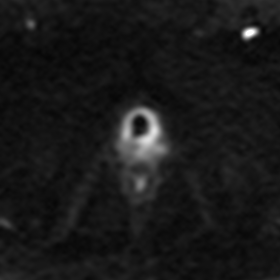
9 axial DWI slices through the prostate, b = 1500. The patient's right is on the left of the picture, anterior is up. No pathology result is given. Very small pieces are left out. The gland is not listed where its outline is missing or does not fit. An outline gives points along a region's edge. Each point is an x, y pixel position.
Picture 1. The prostate is at outline (135, 96) (156, 100) (165, 107) (175, 140) (173, 157) (165, 165) (126, 167) (110, 150) (110, 123). Lesion 1 lies in the left posterior gland: outline (154, 128) (162, 129) (165, 150) (158, 160) (141, 160) (136, 153) (137, 135).
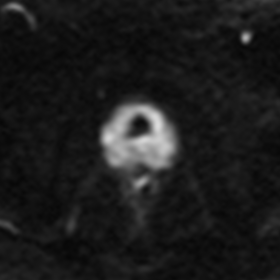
Picture 2. The prostate is at outline (124, 91) (155, 94) (171, 107) (185, 129) (185, 156) (158, 177) (106, 174) (94, 153) (94, 126) (105, 104). Lesion 1 is in the left side of the gland, at outline (152, 123) (167, 123) (176, 129) (176, 151) (168, 164) (159, 168) (148, 164) (145, 153) (145, 133). Lesion 2 (right side of the gland): outline (109, 117) (124, 117) (128, 121) (128, 138) (131, 142) (130, 160) (116, 168) (106, 163) (99, 148) (102, 125).
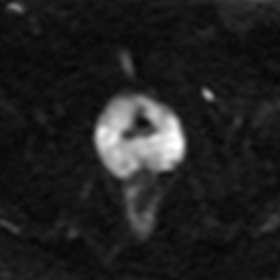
Picture 3. The prostate is at outline (117, 87) (167, 94) (182, 109) (195, 148) (188, 167) (178, 177) (114, 184) (103, 174) (91, 156) (87, 129) (103, 97). Lesion 1 is in the left side of the gland, at outline (158, 117) (173, 117) (182, 126) (185, 156) (170, 171) (152, 171) (145, 159) (145, 133).
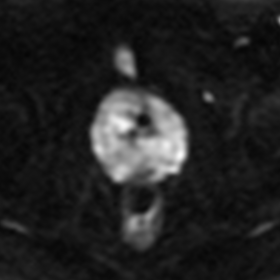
Picture 4. The prostate is at outline (109, 83) (142, 83) (165, 92) (185, 107) (194, 129) (194, 154) (179, 185) (117, 188) (103, 185) (91, 173) (82, 152) (85, 118) (88, 104). Lesion 1 lies in the gland on both sides of the midline: outline (103, 100) (121, 100) (131, 107) (136, 128) (129, 136) (137, 147) (143, 134) (160, 120) (181, 120) (185, 156) (176, 170) (155, 174) (141, 155) (134, 176) (126, 180) (106, 177) (91, 148) (91, 123).
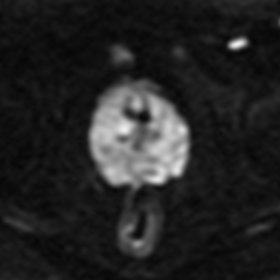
Picture 5. Lesion 1 (prostate region, across the midline): outline (163, 106) (176, 106) (193, 123) (193, 171) (184, 180) (156, 191) (132, 191) (102, 179) (94, 171) (94, 132) (104, 128) (140, 134).
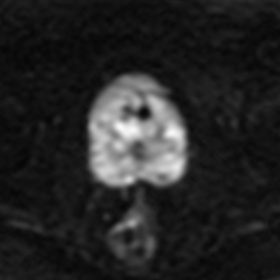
Picture 6. Prostate: outline (121, 71) (164, 74) (188, 118) (191, 175) (176, 194) (160, 194) (149, 188) (103, 191) (85, 173) (82, 133) (91, 89) (102, 75). Lesion 1 lies in the posterior gland on both sides of the midline: outline (167, 114) (179, 115) (185, 138) (185, 173) (176, 188) (163, 188) (149, 177) (121, 186) (97, 179) (91, 170) (91, 149) (97, 143) (113, 143) (136, 157) (143, 157) (156, 144).
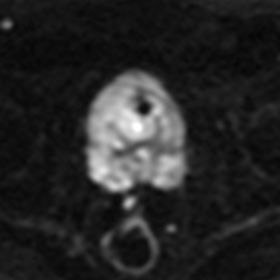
Picture 7. Prostate: outline (108, 65) (133, 65) (148, 72) (179, 103) (192, 165) (192, 184) (181, 195) (139, 195) (110, 201) (73, 182) (76, 100) (88, 78). Lesion 1 lies in the right side of the gland: outline (113, 70) (137, 83) (133, 104) (149, 116) (145, 145) (121, 144) (120, 146) (135, 166) (130, 189) (100, 189) (81, 178) (84, 107) (97, 83).
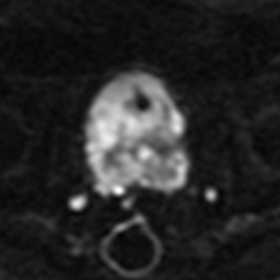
Picture 8. Prostate: outline (117, 66) (162, 69) (193, 117) (194, 177) (178, 197) (128, 191) (112, 200) (98, 200) (91, 193) (79, 157) (76, 124) (91, 89) (105, 72). Lesion 1 is in the right side of the gland, at outline (109, 83) (136, 86) (134, 120) (125, 143) (142, 155) (151, 180) (98, 194) (82, 131) (85, 118).
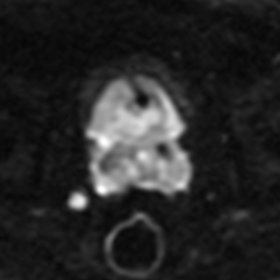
Picture 9. Prostate: outline (127, 63) (164, 74) (191, 125) (191, 155) (196, 163) (196, 194) (192, 200) (148, 203) (137, 197) (121, 197) (99, 203) (88, 187) (88, 148) (79, 137) (82, 116) (94, 84) (114, 66). Lesion 1 is in the right anterior gland, crossing the midline, at outline (118, 77) (133, 80) (136, 108) (143, 108) (149, 100) (162, 106) (162, 124) (145, 139) (113, 154) (101, 154) (91, 133) (91, 112) (105, 86).
- Lesion 1 is in the gland on both sides of the midline, on pictures 1 to 9; markedly hyperintense to the adjacent tissue on picture 5.
- Lesion 2: right side of the gland, outlined on picture 2; markedly hyperintense to the adjacent tissue.